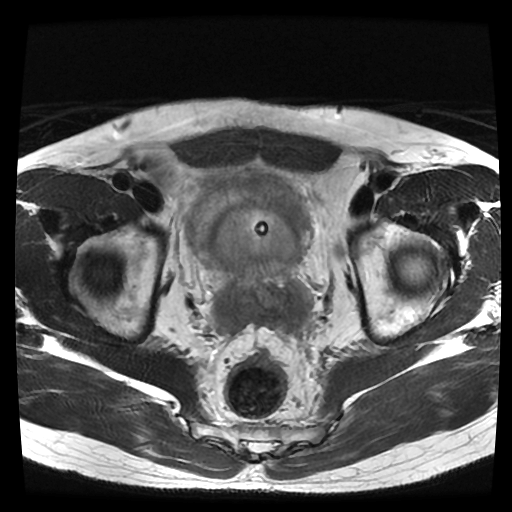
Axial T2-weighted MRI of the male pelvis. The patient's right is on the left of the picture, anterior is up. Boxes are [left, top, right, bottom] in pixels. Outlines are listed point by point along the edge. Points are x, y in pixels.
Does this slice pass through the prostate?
Yes.
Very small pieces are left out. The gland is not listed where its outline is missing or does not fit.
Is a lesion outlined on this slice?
Yes, one.
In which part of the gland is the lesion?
In the prostate region, across the midline.
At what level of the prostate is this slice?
Base.
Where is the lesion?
Box [213, 279, 312, 336].
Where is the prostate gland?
Box [206, 202, 312, 336].